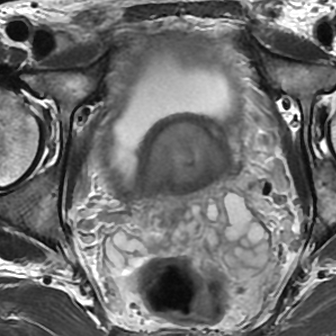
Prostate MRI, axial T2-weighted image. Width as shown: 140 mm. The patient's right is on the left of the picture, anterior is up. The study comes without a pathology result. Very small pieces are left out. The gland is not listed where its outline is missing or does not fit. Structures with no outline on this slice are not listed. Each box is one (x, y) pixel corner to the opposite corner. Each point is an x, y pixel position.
Findings: Level: base. Prostate gland: box (146, 115) to (230, 195). The central gland is at (189, 154). This slice has no outlined lesion. On this slice the prostate is 35 mm wide and 33 mm front to back.